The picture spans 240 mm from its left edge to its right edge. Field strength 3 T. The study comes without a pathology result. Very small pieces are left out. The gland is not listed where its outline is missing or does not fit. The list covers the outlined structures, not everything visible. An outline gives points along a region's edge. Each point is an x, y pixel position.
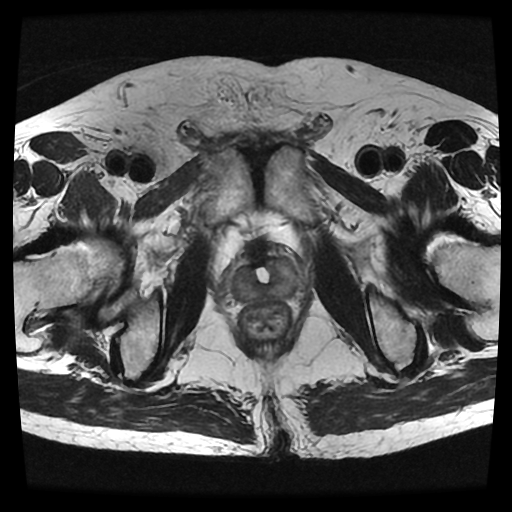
Findings: T2-weighted prostate MRI, transverse slice. This slice is at the mid-gland. Prostate: outline 252,237 282,242 302,256 310,273 303,306 258,303 234,309 223,301 218,276 237,247. The central gland is at outline 256,244 269,247 267,250 270,253 284,253 294,260 302,274 302,285 295,296 262,296 246,301 234,296 234,272 248,260 246,251. Periprostatic fat: outline 256,205 277,208 305,229 312,250 311,267 293,247 253,238 237,248 214,281 214,249 222,230 240,211. It lies anterior to and on both sides of the gland. Fat-to-gland area ratio on this slice: about 0.7. No lesion is outlined on this slice.